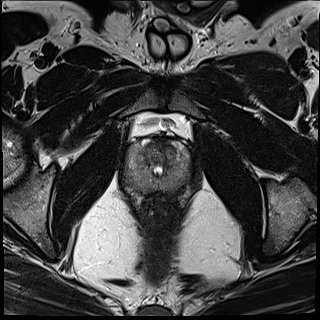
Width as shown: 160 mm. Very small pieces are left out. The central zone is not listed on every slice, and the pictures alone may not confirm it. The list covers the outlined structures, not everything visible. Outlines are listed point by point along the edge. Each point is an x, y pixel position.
{"study": "Axial T2-weighted MRI of the prostate", "peripheral zone (PZ)": "outline 149,139 144,160 150,173 160,179 169,176 177,167 177,153 170,141 178,141 187,149 191,157 191,172 182,186 166,192 165,185 158,182 149,194 143,194 127,184 123,177 125,155 133,144", "transition zone (TZ)": "outline 150,143 169,144 176,149 175,168 165,177 152,175 146,166 145,148", "anterior fibromuscular stroma (AFMS)": "outline 151,139 168,139 170,143 151,142", "gland size": "34 x 28 mm (transverse x anteroposterior)", "transition zone share": "about 30% of the gland's area", "peripheral zone signal": "hyperintense to the transition zone"}